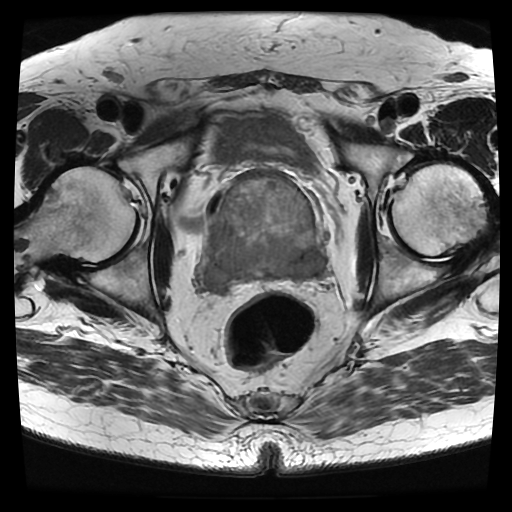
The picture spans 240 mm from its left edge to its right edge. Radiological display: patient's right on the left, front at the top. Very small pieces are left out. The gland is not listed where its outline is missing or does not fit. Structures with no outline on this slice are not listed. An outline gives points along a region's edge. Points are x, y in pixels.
Findings: Prostate MRI, axial T2-weighted image. Level: mid-gland. The prostate is at outline (247, 168) (276, 172) (305, 196) (326, 272) (298, 281) (235, 280) (229, 282) (224, 297) (204, 294) (197, 288) (197, 275) (207, 210) (225, 182). Periprostatic adipose tissue: outline (240, 162) (285, 164) (312, 175) (319, 165) (329, 165) (339, 172) (354, 173) (364, 179) (365, 196) (356, 228) (360, 320) (355, 328) (347, 322) (305, 197) (279, 174) (261, 168) (248, 168) (221, 180) (211, 194) (203, 221) (199, 260) (191, 273) (194, 289) (200, 298) (200, 311) (180, 360) (168, 342) (163, 323) (168, 275) (166, 221) (170, 197) (182, 178) (196, 167). It is outlined on both sides of the prostate. The lesion lies in the posterior gland on both sides of the midline: outline (216, 222) (228, 223) (246, 239) (264, 236) (310, 253) (322, 271) (314, 276) (238, 274) (230, 276) (220, 292) (209, 291) (204, 266) (208, 234). Size on this slice: 56 x 33 mm. It takes up about 40% of the gland's cross-section. It is mildly hypointense to the adjacent prostate tissue. The gland measures 60 mm transverse by 60 mm anteroposterior on this slice.